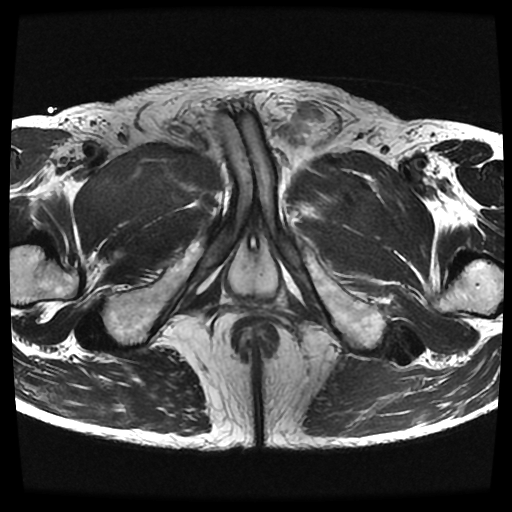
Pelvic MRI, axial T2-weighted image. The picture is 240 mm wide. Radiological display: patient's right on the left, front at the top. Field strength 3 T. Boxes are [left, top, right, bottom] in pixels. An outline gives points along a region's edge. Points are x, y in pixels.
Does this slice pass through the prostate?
This slice does not pass through the prostate. The slice is inferior to the prostate apex.